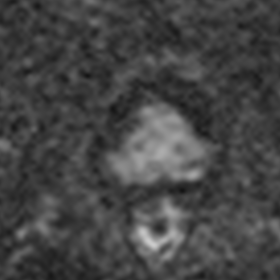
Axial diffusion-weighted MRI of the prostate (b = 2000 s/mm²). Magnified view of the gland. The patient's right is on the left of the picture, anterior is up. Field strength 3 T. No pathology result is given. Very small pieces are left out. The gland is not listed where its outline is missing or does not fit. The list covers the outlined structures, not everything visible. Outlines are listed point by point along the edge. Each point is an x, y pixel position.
Position of the prostate gland: outline (140, 89) (183, 90) (222, 133) (227, 164) (208, 194) (136, 203) (97, 184) (93, 154). No lesion is outlined on this slice.